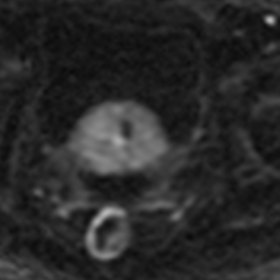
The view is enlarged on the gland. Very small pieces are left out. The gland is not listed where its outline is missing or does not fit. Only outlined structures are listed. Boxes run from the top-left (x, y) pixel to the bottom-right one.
Axial diffusion-weighted MRI of the prostate (b = 1500 s/mm²). Prostate gland: box (57, 96) to (171, 182). This slice has no outlined lesion.